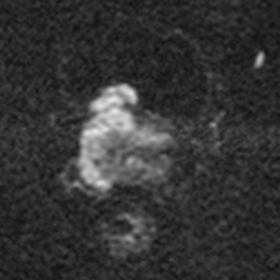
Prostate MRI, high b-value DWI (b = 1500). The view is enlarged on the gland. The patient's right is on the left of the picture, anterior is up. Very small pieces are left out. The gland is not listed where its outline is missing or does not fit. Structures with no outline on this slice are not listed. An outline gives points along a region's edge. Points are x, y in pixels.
Findings: Position of the prostate gland: outline (117, 83) (137, 83) (154, 108) (172, 114) (176, 162) (169, 180) (164, 183) (118, 185) (109, 192) (96, 194) (80, 172) (78, 115) (92, 94). The lesion is in the right anterior gland, crossing the midline, at outline (110, 90) (129, 90) (140, 99) (138, 105) (128, 109) (138, 124) (136, 136) (110, 134) (104, 139) (95, 139) (87, 134) (83, 125) (87, 111) (100, 95). It takes up about 25% of the gland's cross-section. It is markedly hyperintense to the adjacent prostate tissue.